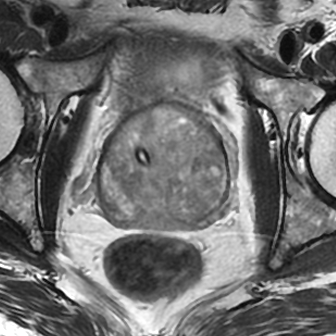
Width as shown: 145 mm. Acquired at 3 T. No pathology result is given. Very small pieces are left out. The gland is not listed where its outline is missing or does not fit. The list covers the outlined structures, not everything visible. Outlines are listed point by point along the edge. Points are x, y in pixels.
{"study": "Prostate MRI, axial T2-weighted image", "prostate": "outline 162,95 194,97 225,121 240,144 239,195 229,218 216,231 116,232 95,212 91,158 104,129 128,107", "central gland": "outline 153,103 192,111 227,143 230,196 218,214 195,228 157,218 118,224 101,203 98,165 104,143 128,114", "periprostatic fat": "outline 113,69 122,75 116,96 117,114 106,125 93,152 90,186 95,205 68,217 52,243 52,219 82,118 94,88; outline 231,79 242,87 248,100 255,142 253,171 258,202 258,222 253,247 247,230 237,211 240,148 225,122 206,107 208,101; on both sides of the gland; 0.4 times the gland's area", "lesion": "none outlined", "gland size": "65 x 59 mm (transverse x anteroposterior)"}